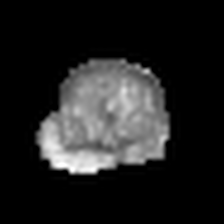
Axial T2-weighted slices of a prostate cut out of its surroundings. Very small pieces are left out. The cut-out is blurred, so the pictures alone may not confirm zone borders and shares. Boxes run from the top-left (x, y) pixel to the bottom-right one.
Picture 1. Central gland: box (59, 59) to (165, 150).
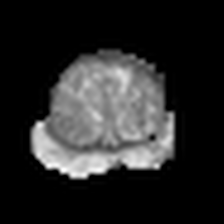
Picture 2. Central gland: box (50, 49) to (165, 150).
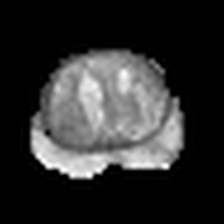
Picture 3. Central gland: box (40, 49) to (170, 150).
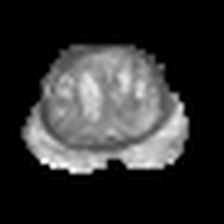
Picture 4. Central gland: box (40, 45) to (170, 150).
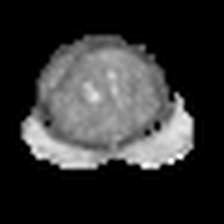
Picture 5. Position of the central gland: box (36, 35) to (170, 145).
The central gland accounts for about 70% of the outlined gland volume.